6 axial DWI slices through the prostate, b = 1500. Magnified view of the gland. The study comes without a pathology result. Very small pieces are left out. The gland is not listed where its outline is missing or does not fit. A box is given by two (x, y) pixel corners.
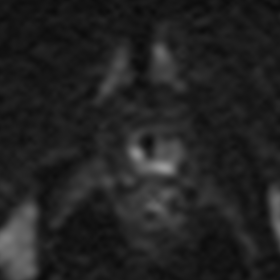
Picture 1. Prostate gland: box (115, 125)-(197, 186). The lesion (gland on both sides of the midline): box (135, 149)-(181, 178).
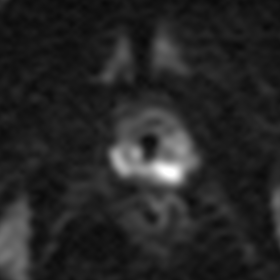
Picture 2. The prostate gland is at box (106, 116)-(209, 195). The lesion lies in the left side of the gland, crossing the midline: box (148, 149)-(189, 182).
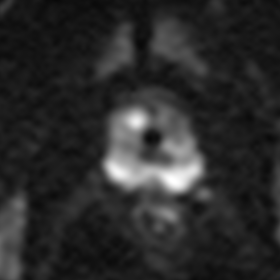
Picture 3. Position of the prostate gland: box (102, 96)-(209, 195). The lesion is in the left posterior gland, crossing the midline, at box (144, 158)-(201, 186).
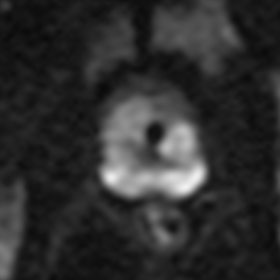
Picture 4. Prostate gland: box (98, 79)-(218, 203). The lesion (left posterior gland): box (164, 162)-(205, 195).
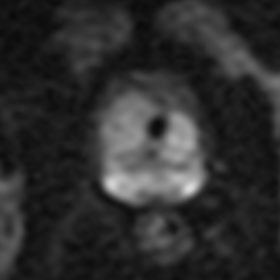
Picture 5. Prostate gland: box (94, 75)-(218, 211). The lesion (left posterior gland): box (168, 162)-(205, 195).
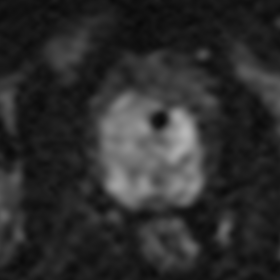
Picture 6. The prostate gland is at box (90, 79)-(222, 215). The lesion (left side of the gland): box (164, 104)-(201, 166).
The prostate has its largest area on picture 6. The lesion is in the left side of the gland, on pictures 1 to 6, largest on picture 6; hyperintense to the adjacent tissue on picture 6.